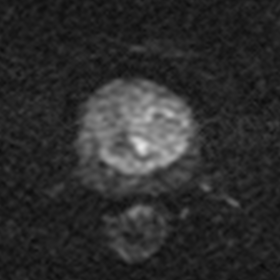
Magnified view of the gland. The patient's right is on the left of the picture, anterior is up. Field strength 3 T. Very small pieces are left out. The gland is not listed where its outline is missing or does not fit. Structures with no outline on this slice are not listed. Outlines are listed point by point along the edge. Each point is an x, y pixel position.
Findings: Prostate MRI, high b-value DWI (b = 1500). The prostate is at outline 134,77 166,77 196,100 209,125 209,163 198,184 171,197 148,202 96,202 81,193 76,178 74,114 81,98 101,82. The lesion is in the anterior gland on both sides of the midline, at outline 132,84 157,84 185,99 196,117 193,136 157,127 137,127 118,139 87,139 81,123 86,105 106,92. It takes up about 30% of the gland's cross-section. Relative to the tissue around it, it is hyperintense.